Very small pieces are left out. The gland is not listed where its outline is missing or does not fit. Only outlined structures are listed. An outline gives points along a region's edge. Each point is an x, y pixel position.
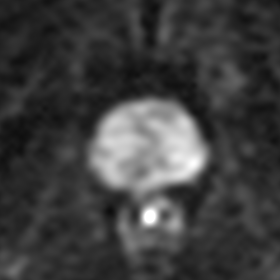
DWI of the prostate at b = 1500 s/mm², axial slice. Prostate gland: outline 148,82 168,83 207,119 212,174 199,191 111,196 89,180 89,117 110,96. This slice has no outlined lesion.